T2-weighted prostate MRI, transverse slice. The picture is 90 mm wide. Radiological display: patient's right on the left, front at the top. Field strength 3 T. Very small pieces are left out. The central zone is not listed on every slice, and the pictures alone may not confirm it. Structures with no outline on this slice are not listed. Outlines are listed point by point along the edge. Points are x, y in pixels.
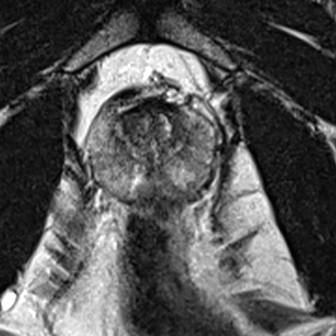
Findings: Peripheral zone (PZ): right part outline 113,113 118,114 113,127 115,138 145,169 133,198 119,198 101,187 91,166 91,144 95,133 104,127 108,116; left part outline 184,107 214,128 214,160 208,181 197,189 174,185 164,168 165,162 178,158 190,145 190,127 184,119. Transition zone: outline 144,110 167,110 184,118 190,135 178,157 162,164 140,164 115,137 115,122 123,114. Central zone (CZ): outline 153,174 171,178 174,185 186,189 189,196 174,202 160,196 138,198 136,187 143,183 143,178. Position of the anterior fibromuscular stroma (AFMS): outline 143,101 176,103 179,108 177,113 169,110 158,110 156,108 145,108 143,110 130,112. About 35% of the gland's area here is transition zone. The peripheral zone has higher T2 signal than the transition zone.